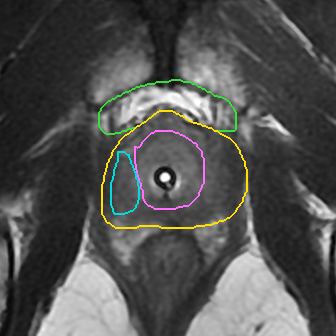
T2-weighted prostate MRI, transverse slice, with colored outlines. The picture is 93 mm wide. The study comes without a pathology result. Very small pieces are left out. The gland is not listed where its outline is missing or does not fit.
- The magenta line outlines the central gland.
- The green line outlines the periprostatic fat.
- The yellow line outlines the prostate.
- Cyan: a lesion in the right posterior peripheral zone.
The slice passes through the prostate at the apex. Relative to the tissue around it, the lesion is mildly hypointense.